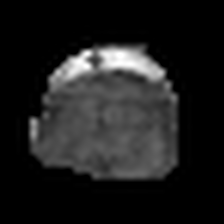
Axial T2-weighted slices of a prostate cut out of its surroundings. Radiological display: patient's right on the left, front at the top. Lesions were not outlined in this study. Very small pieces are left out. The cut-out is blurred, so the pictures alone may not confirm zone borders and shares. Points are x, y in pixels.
Picture 1. Central gland: (112, 103).
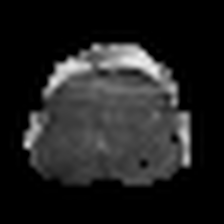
Picture 2. Position of the central gland: (112, 105).
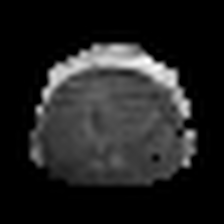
Picture 3. Central gland: (112, 105).
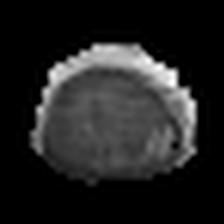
Picture 4. Position of the central gland: (112, 104).
- The central gland accounts for about 80% of the outlined gland volume.
- About 20% of the outlined gland is peripheral zone.